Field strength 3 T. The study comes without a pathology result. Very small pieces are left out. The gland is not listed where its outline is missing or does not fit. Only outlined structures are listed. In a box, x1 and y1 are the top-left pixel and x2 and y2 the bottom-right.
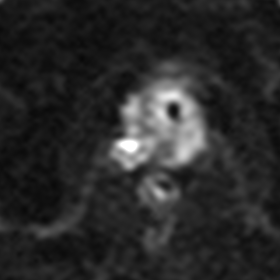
Findings: Axial diffusion-weighted MRI of the prostate (b = 1500 s/mm²). Prostate gland: box x1=87 y1=56 x2=220 y2=192. The lesion (right side of the gland): box x1=101 y1=84 x2=175 y2=182. It occupies about 35% of the gland on this slice.